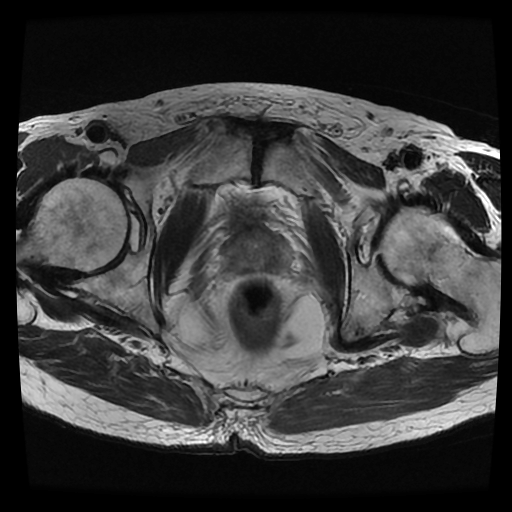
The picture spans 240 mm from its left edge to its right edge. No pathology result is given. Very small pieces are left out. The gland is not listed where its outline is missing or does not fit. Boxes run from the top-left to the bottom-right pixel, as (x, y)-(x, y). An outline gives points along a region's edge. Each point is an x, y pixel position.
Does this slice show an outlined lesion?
No.
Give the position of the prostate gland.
Box (214, 224)-(297, 282).
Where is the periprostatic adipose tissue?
Outline (232, 180) (248, 186) (277, 183) (286, 186) (297, 197) (305, 212) (322, 272) (320, 281) (302, 277) (298, 250) (284, 232) (264, 222) (241, 220) (222, 233) (205, 289) (185, 293) (173, 291) (174, 279) (203, 223) (214, 193) (222, 183).
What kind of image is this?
Axial T2-weighted MRI of the prostate.